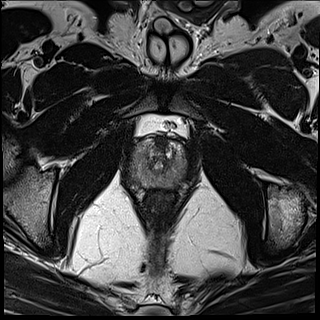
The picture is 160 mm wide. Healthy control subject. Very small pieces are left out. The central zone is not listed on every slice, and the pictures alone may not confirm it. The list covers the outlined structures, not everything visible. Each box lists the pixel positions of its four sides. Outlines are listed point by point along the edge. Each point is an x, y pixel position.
Findings: Axial T2W image from a prostate MRI. Peripheral zone: outline (151, 139) (153, 146) (147, 153) (147, 163) (149, 168) (156, 173) (165, 173) (178, 161) (177, 150) (170, 141) (177, 142) (187, 153) (185, 175) (172, 190) (162, 187) (143, 187) (131, 176) (129, 169) (131, 151) (139, 141). The transition zone is at box left=147, top=147, right=178, bottom=173. Position of the anterior fibromuscular stroma (AFMS): box left=154, top=138, right=168, bottom=146.